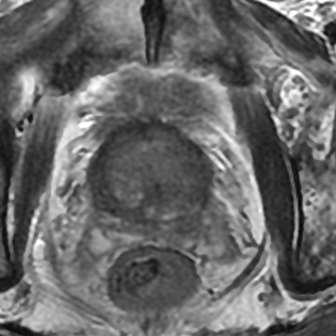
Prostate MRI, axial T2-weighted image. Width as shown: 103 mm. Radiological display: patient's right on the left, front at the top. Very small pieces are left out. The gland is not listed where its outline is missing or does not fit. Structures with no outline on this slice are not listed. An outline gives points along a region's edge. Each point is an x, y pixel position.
The slice passes through the prostate at the base. Position of the prostate: outline 140,115 176,118 220,164 220,214 195,243 114,242 84,214 81,181 90,151 106,132. Central gland: outline 141,120 176,127 209,157 207,196 176,219 132,220 109,211 96,192 98,149. Periprostatic adipose tissue, in 2 parts: outline 93,78 101,85 100,125 80,175 79,199 85,210 85,223 77,253 70,261 60,259 54,248 45,189 45,159 57,120 79,99; outline 222,83 231,87 239,136 255,160 269,208 268,232 254,250 237,244 223,203 219,159 196,130 214,112. It is outlined on both sides of the prostate. The lesion is in the left posterior gland, at outline 188,214 202,217 202,230 191,238 184,238 175,232 175,227 179,218. Size on this slice: 9 x 7 mm. Relative to the tissue around it, it is mildly hypointense. On this slice the prostate is 42 mm wide and 39 mm front to back. About 60% of the gland's area here is central gland.